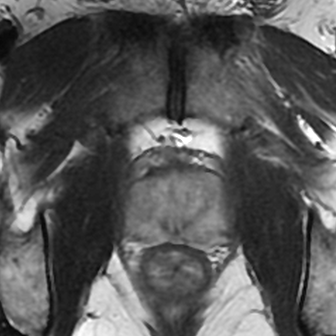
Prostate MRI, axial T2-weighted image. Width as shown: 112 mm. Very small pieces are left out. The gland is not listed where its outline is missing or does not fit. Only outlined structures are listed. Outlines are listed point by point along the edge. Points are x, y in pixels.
The prostate is at outline 160,139 209,146 231,164 242,219 228,255 202,258 117,242 126,162. Central gland: outline 179,162 219,169 223,192 197,231 171,240 136,224 127,186 148,166. Periprostatic adipose tissue: outline 158,115 199,116 219,123 229,152 218,153 208,147 161,140 126,154 127,129 131,123 140,117. It lies anterior to the gland. In the midline the fat in front of the gland is 8 mm thick. Its area is about 0.2 times that of the gland on this slice. This slice has no outlined lesion.